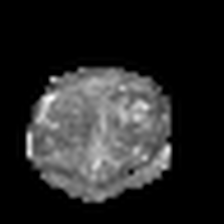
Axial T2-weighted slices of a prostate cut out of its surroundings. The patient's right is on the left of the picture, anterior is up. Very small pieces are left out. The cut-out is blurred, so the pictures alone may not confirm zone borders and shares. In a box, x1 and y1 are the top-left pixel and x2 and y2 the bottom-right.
Picture 1. The central gland is at box x1=27 y1=67 x2=171 y2=184.
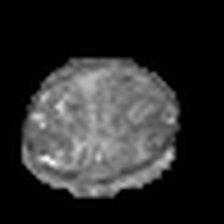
Picture 2. Position of the central gland: box x1=22 y1=58 x2=180 y2=179.
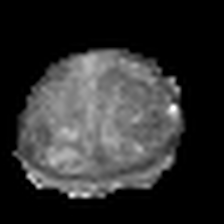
Picture 3. Position of the central gland: box x1=17 y1=49 x2=185 y2=175.
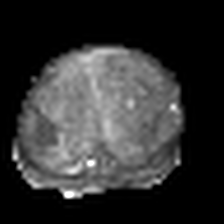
Picture 4. Central gland: box x1=17 y1=44 x2=185 y2=175.
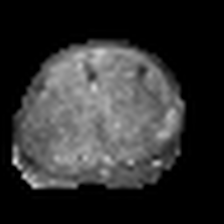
Picture 5. Central gland: box x1=13 y1=40 x2=185 y2=170.
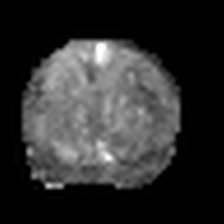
Picture 6. Position of the central gland: box x1=22 y1=40 x2=180 y2=165.
Summary: About 85% of the outlined gland is central gland. The peripheral zone accounts for about 15% of the outlined gland volume.